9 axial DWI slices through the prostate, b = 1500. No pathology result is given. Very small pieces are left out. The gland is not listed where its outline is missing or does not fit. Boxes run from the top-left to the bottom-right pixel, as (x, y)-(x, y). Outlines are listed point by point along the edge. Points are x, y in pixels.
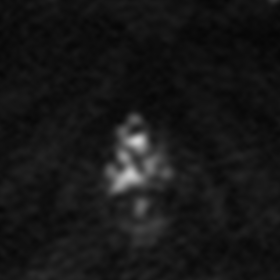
Picture 1. The prostate is at box (103, 110)-(175, 196). The lesion lies in the gland on both sides of the midline: box (110, 117)-(164, 188).
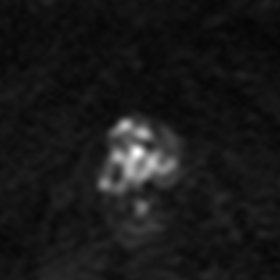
Picture 2. The prostate is at box (92, 113)-(182, 196). The lesion is in the gland on both sides of the midline, at box (99, 127)-(171, 188).
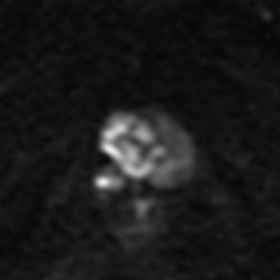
Picture 3. Prostate: box (92, 109)-(196, 196). The lesion (right side of the gland, crossing the midline): box (100, 117)-(164, 185).
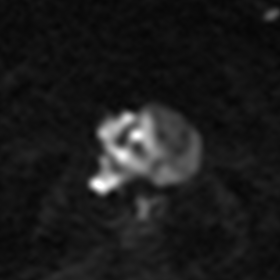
Picture 4. Prostate: box (85, 102)-(203, 199). The lesion lies in the right side of the gland, crossing the midline: box (92, 113)-(167, 192).
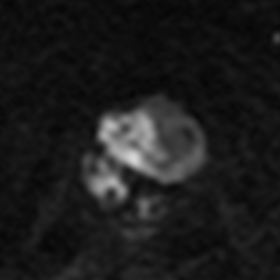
Picture 5. Prostate: box (78, 91)-(210, 210). The lesion lies in the right side of the gland, crossing the midline: box (88, 106)-(164, 206).
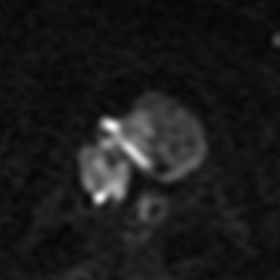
Picture 6. Prostate: box (74, 88)-(210, 210). The lesion (right side of the gland, crossing the midline): box (81, 106)-(157, 203).
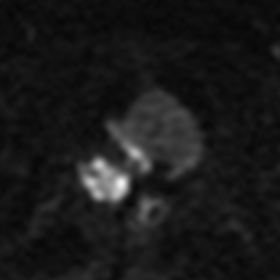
Picture 7. The prostate is at box (74, 88)-(203, 210). The lesion lies in the right side of the gland: outline (119, 120) (126, 120) (135, 129) (146, 148) (149, 166) (128, 187) (123, 196) (119, 199) (108, 199) (92, 191) (82, 177) (81, 166) (86, 160) (115, 163) (124, 154) (114, 129).
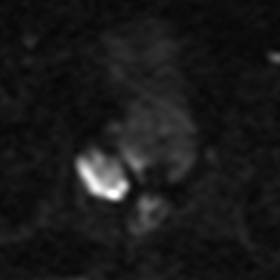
Picture 8. Prostate: box (71, 88)-(196, 206). The lesion is in the right posterior gland, at box (81, 152)-(142, 199).
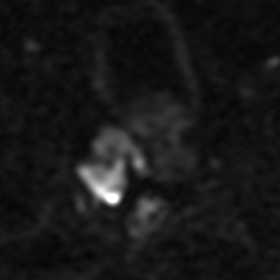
Picture 9. The prostate is at box (78, 91)-(200, 210). The lesion is in the right side of the gland, at box (85, 131)-(142, 206).
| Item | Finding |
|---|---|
| Lesion | right side of the gland, crossing the midline; pictures 1 to 9; markedly hyperintense to the adjacent tissue on picture 6 |